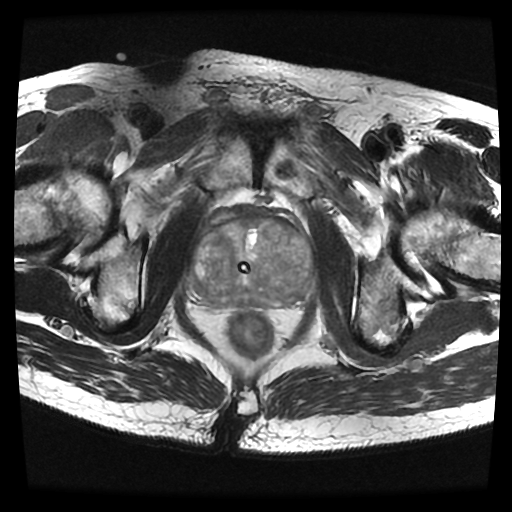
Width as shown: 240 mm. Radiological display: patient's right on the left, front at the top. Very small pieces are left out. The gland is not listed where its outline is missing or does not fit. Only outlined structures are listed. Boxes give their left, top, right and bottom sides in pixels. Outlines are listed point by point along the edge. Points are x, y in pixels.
{"study": "Axial T2-weighted MRI of the prostate", "prostate gland": "box left=179, top=203, right=320, bottom=310", "central gland": "box left=188, top=214, right=315, bottom=304", "periprostatic fat": "outline (232, 183) (250, 183) (258, 187) (280, 185) (296, 194) (306, 204) (311, 234) (295, 215) (282, 207) (242, 203) (205, 210) (207, 198) (213, 191); anterior to the gland; 9 mm thick in the anterior midline", "lesion": "none outlined", "gland size": "66 x 50 mm (transverse x anteroposterior)"}